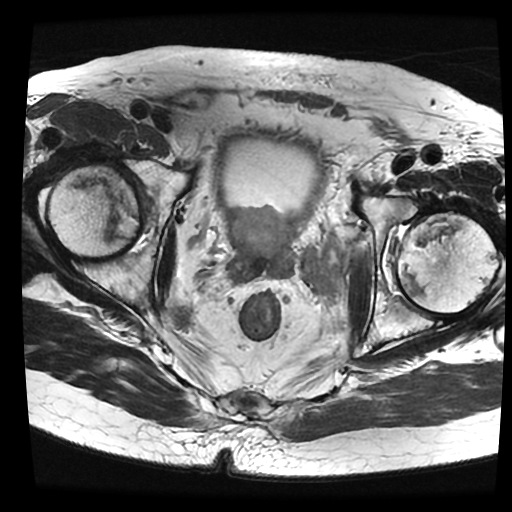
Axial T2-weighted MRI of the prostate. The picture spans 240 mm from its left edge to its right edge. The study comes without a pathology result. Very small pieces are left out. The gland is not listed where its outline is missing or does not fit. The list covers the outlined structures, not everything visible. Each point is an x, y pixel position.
- The lesion is in the prostate region, mostly left of the midline, in 2 parts on this slice, at (241, 267); (321, 263).